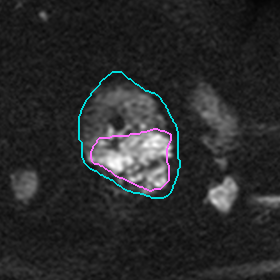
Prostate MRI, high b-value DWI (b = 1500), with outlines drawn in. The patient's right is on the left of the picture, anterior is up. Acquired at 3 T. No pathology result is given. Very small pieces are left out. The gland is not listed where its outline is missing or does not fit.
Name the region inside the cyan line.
The prostate.
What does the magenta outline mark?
A lesion in the posterior gland on both sides of the midline.
Relative to the tissue around it, the lesion is markedly hyperintense.